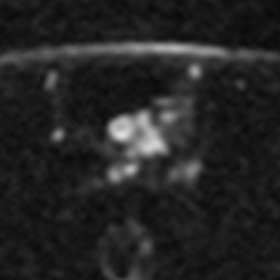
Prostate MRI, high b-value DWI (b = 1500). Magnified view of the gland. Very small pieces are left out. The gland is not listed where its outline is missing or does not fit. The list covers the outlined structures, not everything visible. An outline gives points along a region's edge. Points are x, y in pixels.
Prostate: outline (177, 80) (191, 81) (199, 93) (199, 124) (188, 137) (188, 149) (215, 157) (211, 185) (197, 194) (168, 194) (156, 183) (141, 183) (121, 195) (95, 190) (89, 169) (108, 150) (104, 112) (150, 107) (155, 88). The lesion is in the gland on both sides of the midline, at outline (177, 80) (191, 81) (199, 93) (199, 124) (186, 137) (168, 138) (169, 149) (210, 153) (211, 185) (197, 194) (168, 194) (158, 185) (161, 162) (149, 160) (146, 177) (135, 189) (121, 194) (95, 190) (90, 185) (94, 161) (120, 154) (119, 146) (105, 136) (105, 112) (152, 110) (155, 88). It occupies about 90% of the gland on this slice.